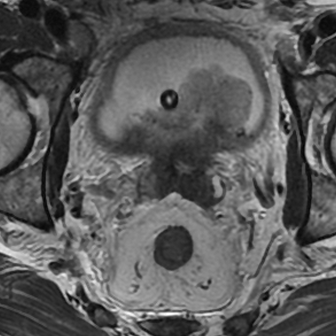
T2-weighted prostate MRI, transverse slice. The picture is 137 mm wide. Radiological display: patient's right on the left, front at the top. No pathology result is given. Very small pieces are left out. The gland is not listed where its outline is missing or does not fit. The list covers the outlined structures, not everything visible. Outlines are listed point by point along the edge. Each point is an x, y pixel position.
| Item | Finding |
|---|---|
| Lesion | prostate region, mostly left of the midline, in 2 parts on this slice; outline (203, 69) (233, 70) (249, 86) (251, 110) (224, 143) (208, 157) (166, 142) (132, 149) (131, 135) (140, 121) (149, 115) (171, 116) (190, 77); outline (166, 151) (175, 156) (175, 163) (182, 170) (205, 167) (215, 174) (217, 198) (212, 210) (195, 209) (173, 197) (154, 199) (154, 178) (149, 163) (155, 154) |